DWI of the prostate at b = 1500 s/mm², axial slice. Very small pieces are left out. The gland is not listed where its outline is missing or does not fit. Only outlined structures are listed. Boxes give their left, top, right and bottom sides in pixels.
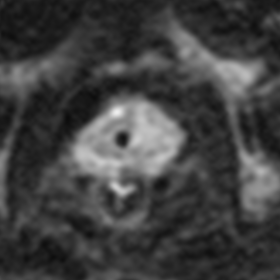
Position of the prostate: box left=79, top=95, right=178, bottom=180. This slice has no outlined lesion.